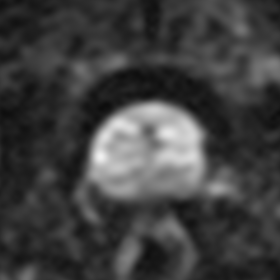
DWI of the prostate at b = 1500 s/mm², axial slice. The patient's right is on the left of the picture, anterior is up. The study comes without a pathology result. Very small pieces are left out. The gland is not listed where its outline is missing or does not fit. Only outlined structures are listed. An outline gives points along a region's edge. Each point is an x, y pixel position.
- Prostate: outline 136,92 185,102 210,122 215,174 201,203 161,209 101,204 80,188 75,157 90,113.
- This slice has no outlined lesion.